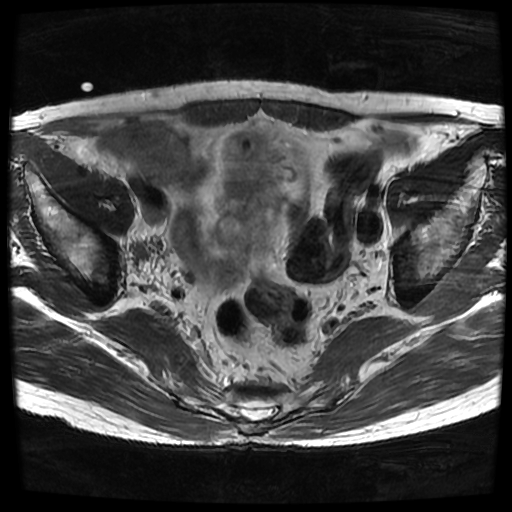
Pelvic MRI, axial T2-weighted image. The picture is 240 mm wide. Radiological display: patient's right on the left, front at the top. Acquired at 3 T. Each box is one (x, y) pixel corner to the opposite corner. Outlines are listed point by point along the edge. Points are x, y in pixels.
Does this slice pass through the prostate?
No. The slice lies above the base of the gland.